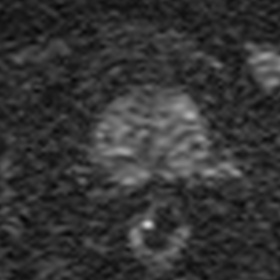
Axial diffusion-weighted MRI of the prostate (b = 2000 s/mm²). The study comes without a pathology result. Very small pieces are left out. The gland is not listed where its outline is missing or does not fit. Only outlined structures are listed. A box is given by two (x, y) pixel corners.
- The prostate gland is at box (82, 74)-(211, 188).
- This slice has no outlined lesion.